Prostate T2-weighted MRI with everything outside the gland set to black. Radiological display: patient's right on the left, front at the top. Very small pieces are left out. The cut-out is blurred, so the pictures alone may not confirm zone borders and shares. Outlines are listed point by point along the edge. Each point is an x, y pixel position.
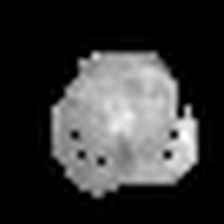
Picture 1. Peripheral zone (PZ): outline 62,100 79,154 107,165 149,165 168,157 188,108 198,127 197,162 175,184 122,185 94,198 66,176 52,154 52,110.
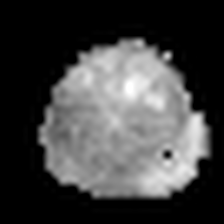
Picture 2. Position of the peripheral zone (PZ): outline 48,107 88,157 108,164 136,165 168,157 173,139 193,113 202,113 210,127 210,155 199,161 196,177 169,197 94,197 61,184 46,169 39,128.
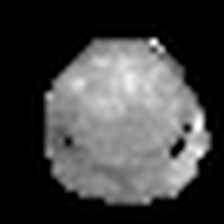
Picture 3. Peripheral zone (PZ): outline 48,94 51,114 66,141 76,146 82,157 102,159 116,171 140,171 160,159 175,157 183,149 185,134 201,108 210,149 198,162 196,177 175,197 141,205 115,205 81,197 53,176 46,156.
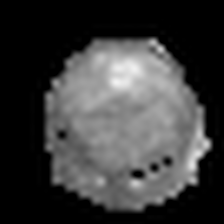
Picture 4. The peripheral zone (PZ) is at outline 48,94 51,120 73,155 89,159 125,178 141,177 181,157 185,141 198,128 202,108 203,128 210,149 198,162 196,183 162,204 149,205 140,211 109,211 55,184 51,155 45,144.
About 65% of the outlined gland is central gland. The peripheral zone accounts for about 35% of the outlined gland volume.